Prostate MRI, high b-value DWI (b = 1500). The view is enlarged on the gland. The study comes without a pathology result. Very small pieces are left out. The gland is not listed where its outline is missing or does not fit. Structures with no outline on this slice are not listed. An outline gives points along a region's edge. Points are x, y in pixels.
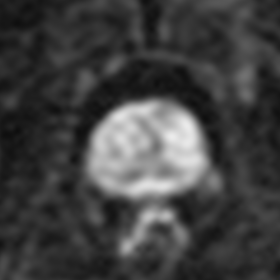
- Position of the prostate: outline (131, 90) (188, 102) (217, 136) (217, 174) (196, 200) (119, 206) (88, 190) (88, 131).
- This slice has no outlined lesion.